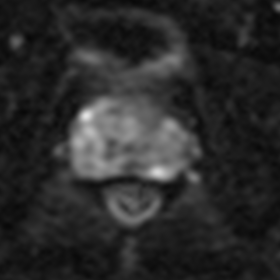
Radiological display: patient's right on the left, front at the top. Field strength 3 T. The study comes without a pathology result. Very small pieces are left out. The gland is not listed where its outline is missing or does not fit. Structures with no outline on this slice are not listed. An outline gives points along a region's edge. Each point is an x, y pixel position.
{"study": "Prostate MRI, high b-value DWI (b = 1500)", "prostate": "outline (112, 85) (161, 95) (199, 125) (206, 136) (206, 165) (191, 184) (83, 185) (68, 175) (68, 111) (91, 92)", "lesion": "right side of the gland; outline (112, 93) (121, 94) (121, 106) (111, 116) (107, 125) (111, 157) (104, 163) (87, 162) (72, 145) (72, 124) (76, 112) (80, 107); hyperintense to the adjacent tissue"}